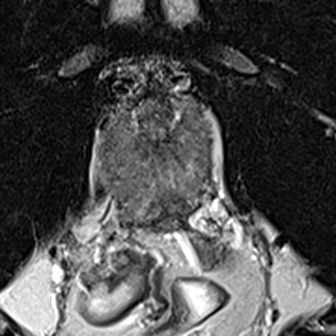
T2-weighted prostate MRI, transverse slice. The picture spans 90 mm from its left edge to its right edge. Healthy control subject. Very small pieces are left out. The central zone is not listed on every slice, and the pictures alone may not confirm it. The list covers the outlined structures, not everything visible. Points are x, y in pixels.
Findings: The peripheral zone lies on both sides: on the right at (126, 174); on the left at (186, 165). The transition zone is at (158, 124). Anterior fibromuscular stroma (AFMS): (157, 94). The transition zone makes up about 25% of the gland's cross-section.